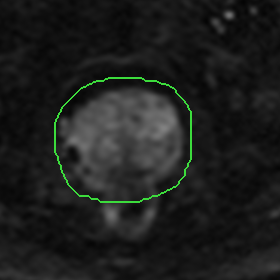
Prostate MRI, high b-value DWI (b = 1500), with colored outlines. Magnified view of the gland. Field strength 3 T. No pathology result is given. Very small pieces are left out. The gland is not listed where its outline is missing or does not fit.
- Outlined in green: the prostate.